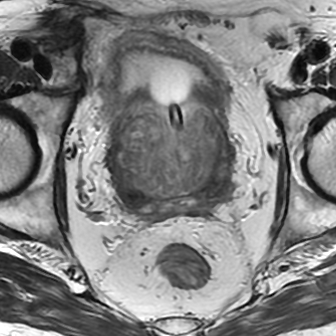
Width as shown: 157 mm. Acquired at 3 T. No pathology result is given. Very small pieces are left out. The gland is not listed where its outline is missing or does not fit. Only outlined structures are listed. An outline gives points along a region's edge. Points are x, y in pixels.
{"study": "Prostate MRI, axial T2-weighted image", "prostate gland": "outline 142,99 169,107 203,99 223,117 238,152 235,193 227,206 207,218 160,220 127,213 110,182 106,154 114,122 127,106", "central gland": "outline 194,108 209,113 224,140 220,169 210,186 171,203 135,197 115,159 120,128 143,113 163,116 179,127", "periprostatic fat": "outline 94,86 108,119 104,160 113,199 127,216 146,225 114,249 89,282 69,235 62,175 73,108; outline 230,72 250,73 259,80 277,126 275,215 254,266 241,231 218,217 236,200 243,177 237,137 227,115; on both sides of the gland; 1.1 times the gland's area", "lesion": "none outlined"}